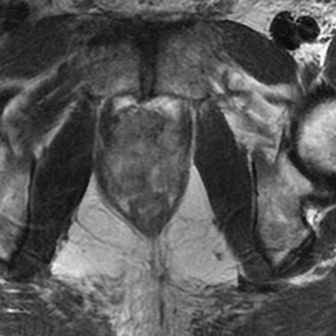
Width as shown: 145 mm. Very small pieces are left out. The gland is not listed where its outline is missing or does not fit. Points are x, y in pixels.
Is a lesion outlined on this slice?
Yes, one.
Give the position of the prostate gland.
(144, 150).
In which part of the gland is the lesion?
In the anterior gland on both sides of the midline.
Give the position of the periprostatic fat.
(174, 101).
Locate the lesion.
(135, 123).
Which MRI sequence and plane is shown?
Axial T2-weighted MRI of the prostate.
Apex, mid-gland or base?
Apex.